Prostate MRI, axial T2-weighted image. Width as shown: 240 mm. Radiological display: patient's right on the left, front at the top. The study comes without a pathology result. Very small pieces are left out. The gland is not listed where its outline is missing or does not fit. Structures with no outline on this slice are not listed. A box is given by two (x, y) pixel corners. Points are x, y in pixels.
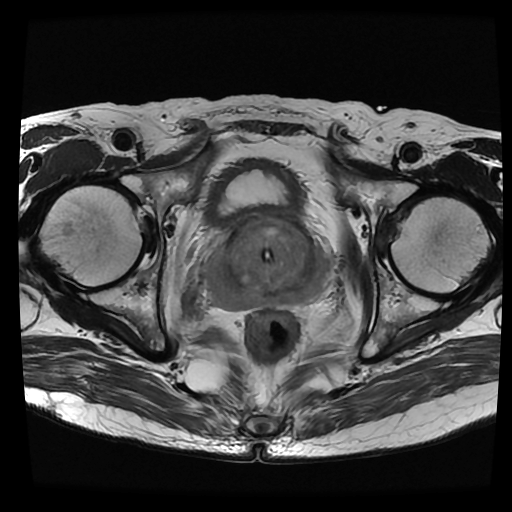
- Level: mid-gland.
- Position of the prostate: box (205, 214)-(326, 314).
- Central gland: (271, 257).
- No lesion is outlined on this slice.